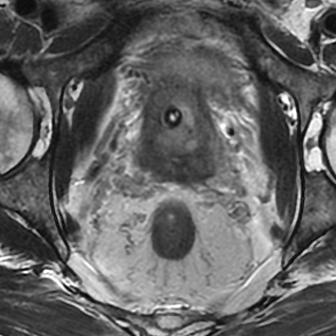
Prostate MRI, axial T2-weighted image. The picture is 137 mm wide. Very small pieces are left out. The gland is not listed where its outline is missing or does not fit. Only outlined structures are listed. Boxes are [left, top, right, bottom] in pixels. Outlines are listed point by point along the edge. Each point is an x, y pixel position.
Findings: Level: mid-gland. The prostate gland is at box [139, 86, 219, 184]. Position of the central gland: box [143, 90, 213, 163]. Periprostatic fat, in 2 parts: (124, 71); outline 252,77 258,78 259,144 272,163 267,199 242,192 235,159 209,107 209,99 237,90. It is outlined on both sides of the prostate. The lesion (posterior peripheral zone on both sides of the midline): outline 210,141 216,143 216,172 205,180 157,178 152,170 141,162 142,152 146,152 155,160 178,163 199,155. Size on this slice: 32 x 16 mm. The gland measures 33 mm transverse by 40 mm anteroposterior on this slice. The central gland makes up about 60% of the gland's cross-section.